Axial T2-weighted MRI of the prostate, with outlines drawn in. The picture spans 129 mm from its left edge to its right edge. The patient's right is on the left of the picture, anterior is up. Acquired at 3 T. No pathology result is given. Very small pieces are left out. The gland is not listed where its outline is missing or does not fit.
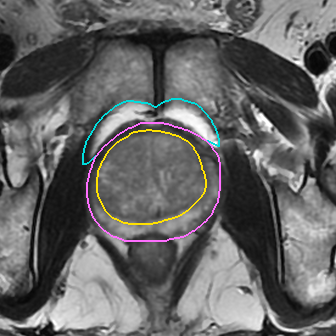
The yellow line outlines the central gland. The cyan line outlines the periprostatic fat. Magenta: the prostate gland.
On this slice the prostate is 51 mm wide and 45 mm front to back. The central gland makes up about 65% of the gland's cross-section.